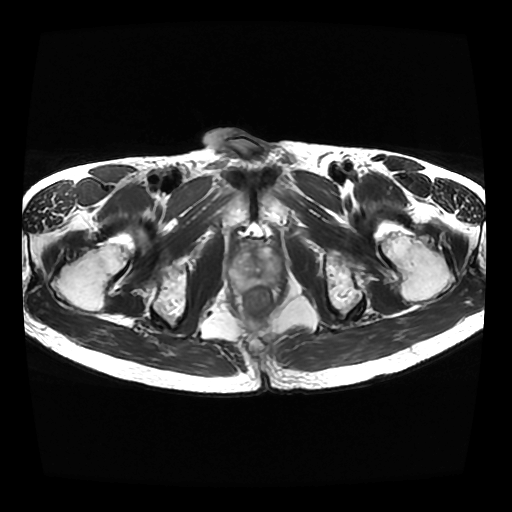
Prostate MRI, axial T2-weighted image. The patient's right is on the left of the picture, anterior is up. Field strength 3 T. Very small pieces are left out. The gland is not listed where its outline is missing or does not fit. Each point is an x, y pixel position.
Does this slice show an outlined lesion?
Yes, one.
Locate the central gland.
(252, 264).
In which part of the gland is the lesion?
In the left peripheral zone.
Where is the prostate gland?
(260, 264).
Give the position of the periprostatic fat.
(255, 229).
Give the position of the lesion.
(272, 273).